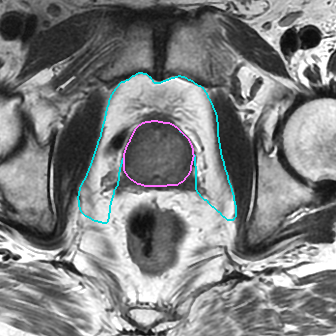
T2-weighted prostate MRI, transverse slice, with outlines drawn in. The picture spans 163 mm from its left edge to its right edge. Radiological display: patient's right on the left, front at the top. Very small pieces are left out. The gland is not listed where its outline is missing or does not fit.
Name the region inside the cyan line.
The periprostatic adipose tissue.
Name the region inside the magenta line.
The prostate.
On this slice the prostate is 33 mm wide and 30 mm front to back.